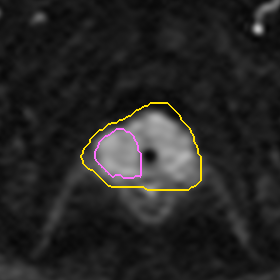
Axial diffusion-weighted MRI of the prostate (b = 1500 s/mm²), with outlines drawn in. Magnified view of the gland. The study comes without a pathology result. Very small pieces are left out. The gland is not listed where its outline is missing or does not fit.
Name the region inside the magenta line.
A lesion in the right side of the gland.
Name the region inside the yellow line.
The prostate gland.